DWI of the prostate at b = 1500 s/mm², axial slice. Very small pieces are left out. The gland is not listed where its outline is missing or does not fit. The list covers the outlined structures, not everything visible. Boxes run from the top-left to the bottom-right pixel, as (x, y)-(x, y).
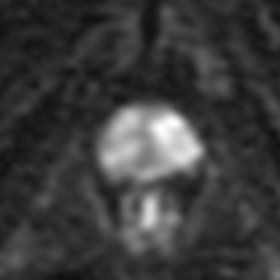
- The prostate gland is at box (85, 92)-(215, 195).
- The lesion (left side of the gland): box (145, 111)-(206, 167). It is hyperintense to the adjacent prostate tissue.